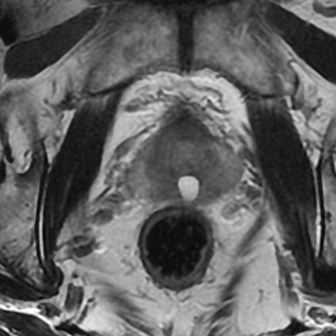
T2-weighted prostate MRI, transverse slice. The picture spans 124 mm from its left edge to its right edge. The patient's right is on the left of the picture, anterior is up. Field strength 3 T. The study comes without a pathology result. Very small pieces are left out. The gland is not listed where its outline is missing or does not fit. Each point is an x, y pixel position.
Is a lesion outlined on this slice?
Yes, one.
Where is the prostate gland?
(187, 157).
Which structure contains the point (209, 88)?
The periprostatic fat.
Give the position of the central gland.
(186, 146).
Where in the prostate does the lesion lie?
In the midline anterior central gland.
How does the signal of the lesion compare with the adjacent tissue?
Hypointense.
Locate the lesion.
(181, 130).